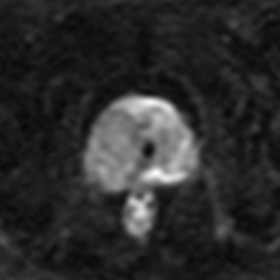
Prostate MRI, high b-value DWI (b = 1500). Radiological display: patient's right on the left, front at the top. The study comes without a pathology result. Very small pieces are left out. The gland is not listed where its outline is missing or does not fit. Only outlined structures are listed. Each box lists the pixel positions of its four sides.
The prostate is at box left=78, top=87, right=208, bottom=199. The lesion is in the gland on both sides of the midline, in 2 parts on this slice, at box left=113, top=94, right=171, bottom=125; box left=134, top=162, right=193, bottom=187. Relative to the tissue around it, it is hyperintense.